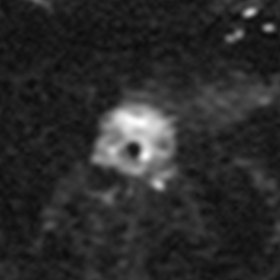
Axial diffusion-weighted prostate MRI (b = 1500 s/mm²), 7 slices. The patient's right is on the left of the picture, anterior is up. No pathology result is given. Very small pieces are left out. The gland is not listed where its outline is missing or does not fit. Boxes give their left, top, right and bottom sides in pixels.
Picture 1. Prostate gland: box left=88, top=101, right=183, bottom=187. The lesion lies in the anterior gland on both sides of the midline: box left=113, top=111, right=155, bottom=143.
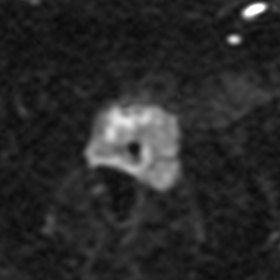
Picture 2. Prostate gland: box left=85, top=92, right=190, bottom=187. The lesion (right anterior gland, crossing the midline): box left=107, top=105, right=158, bottom=143.
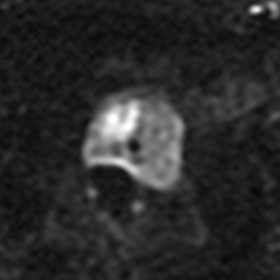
Picture 3. The prostate gland is at box left=78, top=92, right=187, bottom=187. The lesion is in the right anterior gland, at box left=98, top=101, right=139, bottom=146.
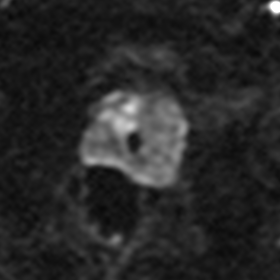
Picture 4. The prostate gland is at box left=69, top=73, right=199, bottom=197. The lesion is in the right anterior gland, crossing the midline, at box left=91, top=82, right=148, bottom=143.
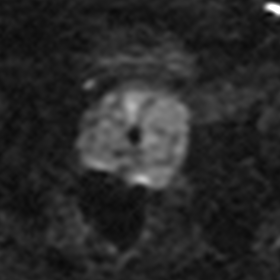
Picture 5. Prostate gland: box left=69, top=63, right=196, bottom=194. The lesion is in the anterior gland on both sides of the midline, at box left=110, top=79, right=158, bottom=133.
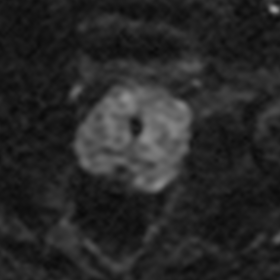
Picture 6. Position of the prostate gland: box left=63, top=73, right=203, bottom=200.
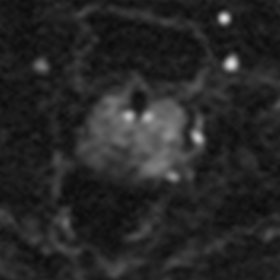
Picture 7. The prostate gland is at box left=63, top=83, right=199, bottom=197.
- The gland's cross-section is largest on picture 6.
- The lesion is in the right anterior gland, crossing the midline, on pictures 1 to 5, largest on picture 4; hyperintense to the adjacent tissue on picture 4.